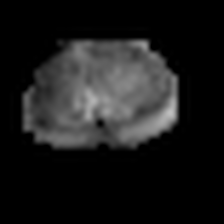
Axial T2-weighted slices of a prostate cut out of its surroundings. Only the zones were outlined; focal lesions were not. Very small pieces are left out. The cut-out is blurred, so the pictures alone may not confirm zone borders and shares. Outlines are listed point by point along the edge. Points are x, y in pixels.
Picture 1. Peripheral zone (PZ): outline 168,71 178,80 177,124 134,149 113,149 106,144 94,149 55,149 37,143 23,128 23,94 31,88 35,117 41,124 99,126 123,115 140,114 158,102 166,94.
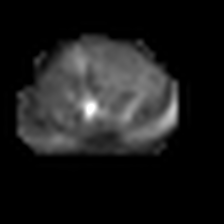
Picture 2. Peripheral zone (PZ): outline 175,83 179,126 159,155 40,156 16,133 16,96 24,86 35,88 36,111 60,130 95,137 141,130 164,107.
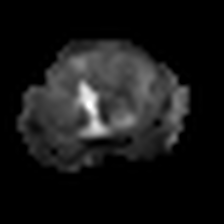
Picture 3. The peripheral zone (PZ) is at outline 168,71 177,76 181,85 189,89 189,112 170,154 147,161 108,155 100,166 61,172 54,167 41,165 30,154 18,130 17,119 23,108 23,94 32,88 35,129 50,144 55,154 66,154 87,143 128,143 139,133 152,131 160,123 166,111.
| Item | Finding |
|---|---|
| Central gland | about 70% of the outlined gland |